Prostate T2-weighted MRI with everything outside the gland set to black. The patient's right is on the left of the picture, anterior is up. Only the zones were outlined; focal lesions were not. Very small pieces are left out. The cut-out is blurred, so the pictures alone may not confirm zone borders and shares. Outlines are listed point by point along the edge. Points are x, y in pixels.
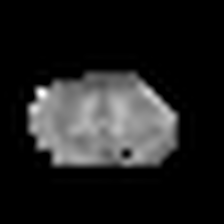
Picture 1. Peripheral zone: outline 55,81 65,84 53,123 71,141 112,159 125,159 160,124 166,106 177,116 176,148 154,166 54,164 29,130 29,107 38,90.
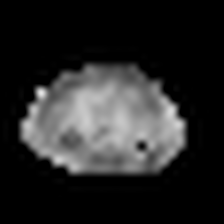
Picture 2. The peripheral zone is at outline 42,88 59,91 60,111 53,130 79,149 142,149 161,115 165,98 177,107 185,124 184,148 158,173 71,173 39,157 22,140 21,124.
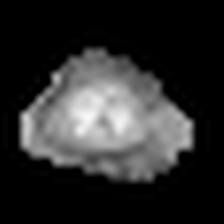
Picture 3. Position of the peripheral zone: outline 165,98 192,122 193,143 168,172 150,181 110,181 80,167 31,157 21,145 21,117 33,106 41,134 98,158 119,157 145,146.
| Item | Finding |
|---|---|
| Gland | largest cross-section on picture 3 |
| Central gland | about 60% of the outlined gland |
| Peripheral zone | about 40% of the outlined gland |